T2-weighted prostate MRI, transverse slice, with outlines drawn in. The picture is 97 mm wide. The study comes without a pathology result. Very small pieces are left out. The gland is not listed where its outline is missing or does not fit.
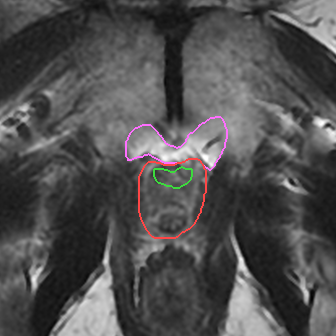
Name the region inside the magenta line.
The periprostatic fat.
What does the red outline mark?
The prostate.
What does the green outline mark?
A lesion in the anterior gland on both sides of the midline.
Level: apex.